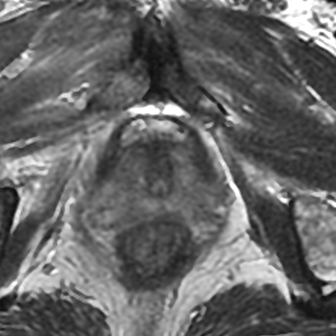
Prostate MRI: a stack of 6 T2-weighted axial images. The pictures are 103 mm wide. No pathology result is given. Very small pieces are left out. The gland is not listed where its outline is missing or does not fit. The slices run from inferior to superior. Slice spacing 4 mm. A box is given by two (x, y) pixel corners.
Picture 1, apex. Central gland: box (143, 150)-(178, 204).
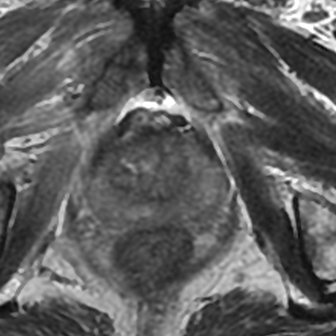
Picture 2, apex. Central gland: box (117, 130)-(199, 198). The lesion lies in the left posterior peripheral zone, crossing the midline: box (138, 189)-(205, 235).
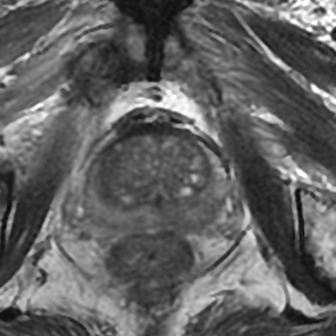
Picture 3, mid-gland. Central gland: box (95, 122)-(210, 214). The lesion (left posterior peripheral zone): box (161, 192)-(220, 232).
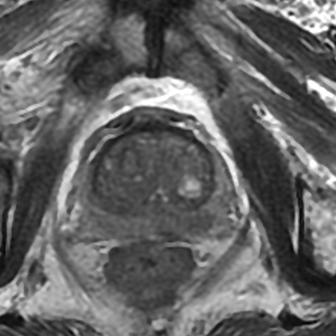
Picture 4, mid-gland. The central gland is at box (95, 125)-(216, 217). The lesion lies in the left posterior peripheral zone: box (161, 207)-(214, 238).
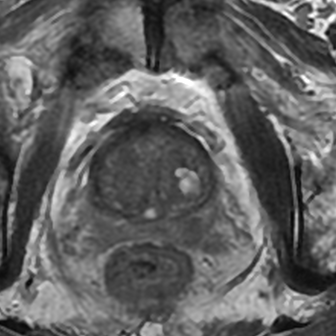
Picture 5, base. The central gland is at box (94, 111)-(216, 220). The lesion lies in the left posterior gland: box (178, 211)-(208, 250).
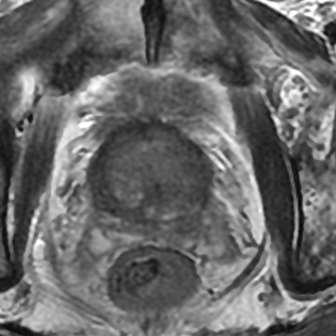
Picture 6, base. The central gland is at box (94, 122)-(208, 220). The lesion (left posterior gland): box (175, 214)-(202, 238).
{"gland": "52 x 42 x 24 mm (transverse x anteroposterior x craniocaudal), about 37 mL", "lesion": "left posterior peripheral zone, apex to base; pictures 2 to 6, about 2.3 mL"}